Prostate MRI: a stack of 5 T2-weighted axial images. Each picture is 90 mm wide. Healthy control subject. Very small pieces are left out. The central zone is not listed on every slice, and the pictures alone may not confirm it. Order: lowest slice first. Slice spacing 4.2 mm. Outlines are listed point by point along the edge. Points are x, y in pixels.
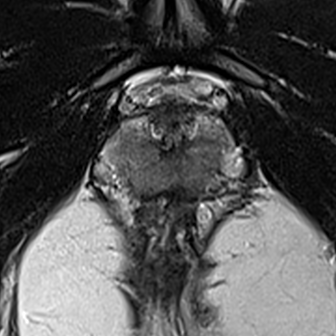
Picture 1. Position of the peripheral zone (PZ): outline 135,118 148,124 148,145 157,159 185,156 195,146 200,119 214,121 226,132 226,161 221,172 204,189 170,187 157,193 137,193 120,174 113,156 113,135.
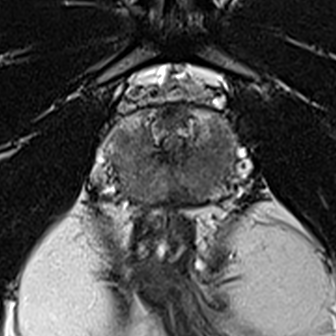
Picture 2. The peripheral zone (PZ) lies on both sides: on the right at outline 141,109 153,111 148,136 156,157 174,167 174,187 159,202 134,199 111,161 111,137; on the left at outline 197,109 221,117 234,138 230,178 212,200 178,183 178,167 196,159 208,141 208,124.
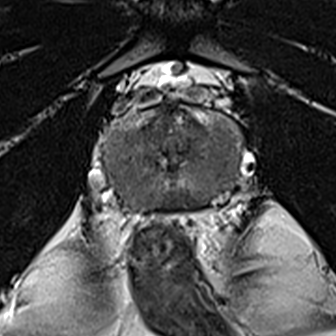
Picture 3. Peripheral zone (PZ): right part outline 151,109 160,115 146,135 148,162 170,178 169,190 149,210 130,210 105,166 105,138 119,120; left part outline 197,107 219,111 238,130 238,178 219,199 204,199 195,191 182,189 176,178 186,167 208,156 210,131 193,114.
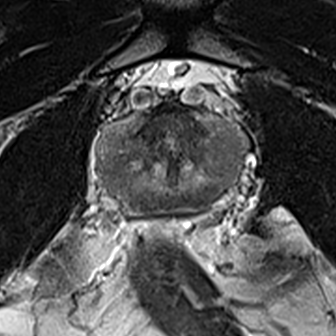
Picture 4. Peripheral zone (PZ): right part outline 134,111 145,113 140,125 142,158 144,169 156,180 156,191 139,205 137,213 130,215 103,189 95,156 103,132; left part outline 197,111 231,122 243,135 243,170 238,182 209,206 201,203 195,180 197,167 210,153 206,126.
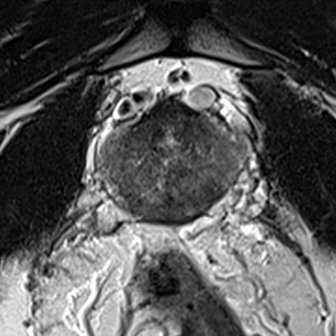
Picture 5. Peripheral zone (PZ): right part outline 147,121 150,126 142,151 146,160 166,176 167,192 157,202 132,210 116,185 111,146 121,133; left part outline 198,115 208,114 225,129 240,163 238,178 211,205 177,185 189,164 205,152 207,133.
At its widest the gland measures about 40 mm transverse by 30 mm anteroposterior. The transition zone accounts for about 25% of the outlined gland volume.